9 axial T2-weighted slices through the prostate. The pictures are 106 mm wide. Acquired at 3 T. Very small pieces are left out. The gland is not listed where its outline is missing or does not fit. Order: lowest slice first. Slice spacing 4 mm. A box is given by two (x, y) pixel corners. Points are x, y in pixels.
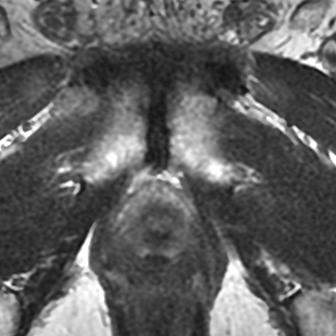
Picture 1, apex. Position of the prostate gland: box (119, 180)-(193, 256).
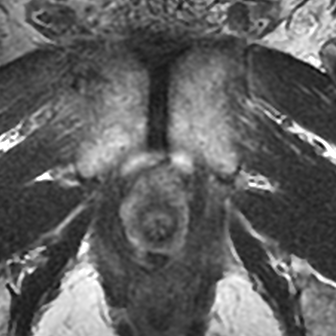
Picture 2, apex. The prostate gland is at box (119, 167)-(192, 256).
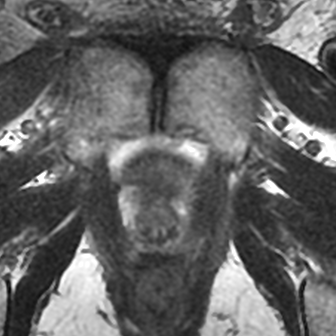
Picture 3, apex. The prostate gland is at box (116, 158)-(198, 258). The lesion is in the anterior gland on both sides of the midline, at (161, 174).
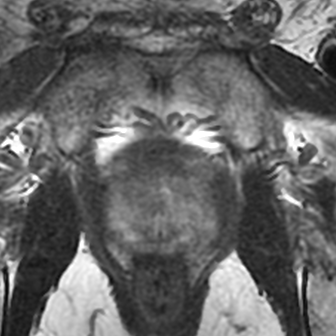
Picture 4, mid-gland. Prostate gland: box (103, 136)-(233, 256). The lesion is in the right anterior gland, crossing the midline, at (154, 157).
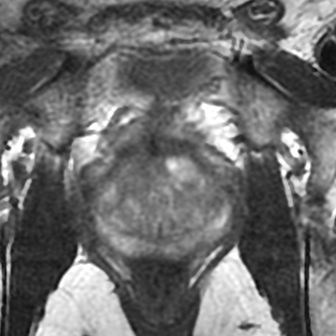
Picture 5, mid-gland. The prostate gland is at box (78, 129)-(245, 267). The lesion lies in the right anterior gland, crossing the midline: (157, 154).
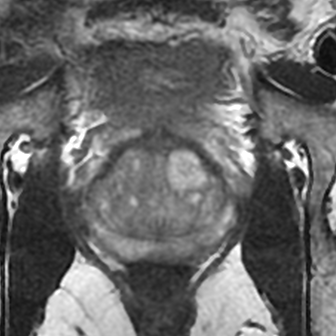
Picture 6, mid-gland. Position of the prostate gland: box (81, 121)-(239, 262).
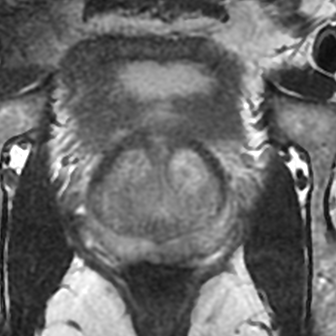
Picture 7, base. Position of the prostate gland: box (78, 126)-(235, 262).
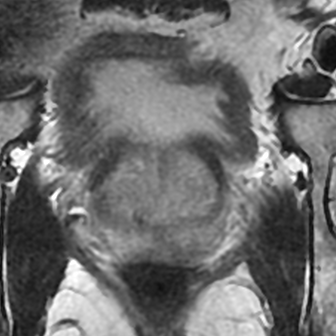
Picture 8, base. Prostate gland: box (67, 137)-(232, 265).
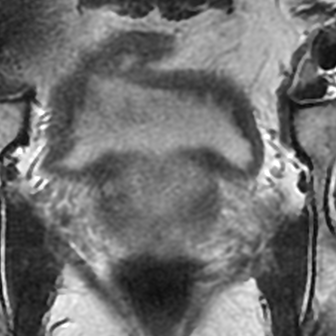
Picture 9, base. Prostate gland: box (101, 154)-(222, 244).
Summary: Prostate: 50 mm transverse, 43 mm anteroposterior, 36 mm craniocaudal; outlined volume about 43 mL. The lesion: right anterior gland, crossing the midline, apex to mid-gland, outlined on pictures 3 to 5, largest on picture 4 (20 x 11 mm), about 1.4 mL; hypointense to the adjacent tissue on picture 4.